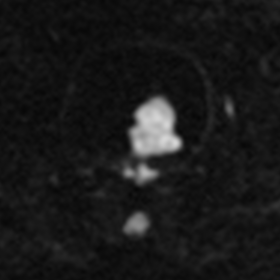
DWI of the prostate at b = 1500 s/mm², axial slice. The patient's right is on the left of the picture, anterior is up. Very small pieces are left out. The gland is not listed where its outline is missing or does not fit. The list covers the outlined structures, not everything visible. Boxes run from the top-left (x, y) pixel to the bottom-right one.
The lesion lies in the prostate region, mostly left of the midline: box (126, 95) to (189, 163).